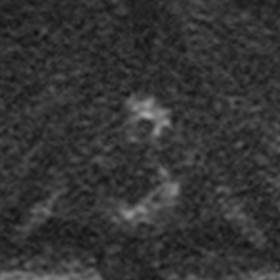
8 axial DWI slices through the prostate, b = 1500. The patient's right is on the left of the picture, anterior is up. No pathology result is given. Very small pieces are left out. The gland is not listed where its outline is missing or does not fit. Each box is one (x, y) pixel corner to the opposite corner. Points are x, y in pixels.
Picture 1. The prostate is at box (115, 86) to (185, 154). Lesion 1 lies in the left side of the gland, crossing the midline: box (130, 94) to (177, 141).
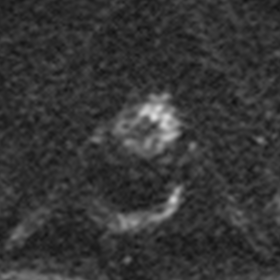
Picture 2. Position of the prostate: box (105, 89) to (190, 161). Lesion 1 (left side of the gland): box (137, 99) to (185, 139).
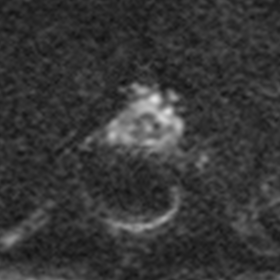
Picture 3. Position of the prostate: box (100, 86) to (192, 159). Lesion 1 lies in the left anterior gland: box (140, 94) to (187, 134).
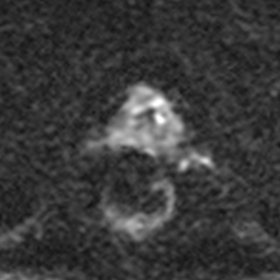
Picture 4. The prostate is at box (97, 74) to (192, 154). Lesion 1 lies in the gland on both sides of the midline: (151, 106).
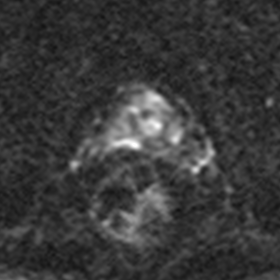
Picture 5. Position of the prostate: box (100, 74) to (200, 164). Lesion 1 (left side of the gland, crossing the midline): box (137, 81) to (185, 151).
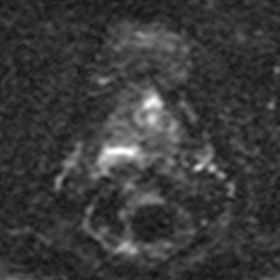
Picture 6. The prostate is at box (105, 74) to (185, 166). Lesion 1 is in the left anterior gland, crossing the midline, at (150, 100).
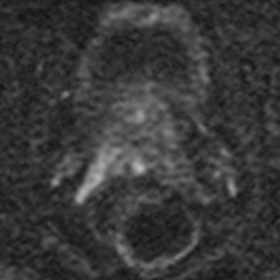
Picture 7. The prostate is at box (95, 86) to (182, 174).
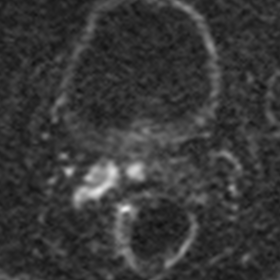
Picture 8. Lesion 2 (prostate region, right of the midline): (101, 179).
{"gland": "largest cross-section on picture 5", "lesion 1": "left side of the gland, crossing the midline; pictures 1 to 6, largest on picture 5; hyperintense to the adjacent tissue on picture 5", "lesion 2": "prostate region, right of the midline; picture 8"}